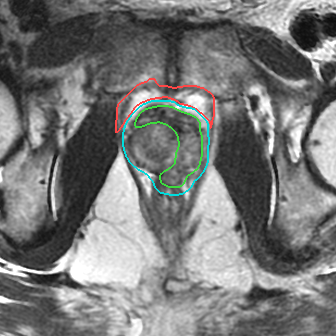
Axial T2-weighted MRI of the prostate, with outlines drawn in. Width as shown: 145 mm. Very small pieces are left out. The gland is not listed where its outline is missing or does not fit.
The red line outlines the periprostatic adipose tissue. Outlined in cyan: the prostate gland. Outlined in green: a lesion in the left side of the gland, crossing the midline.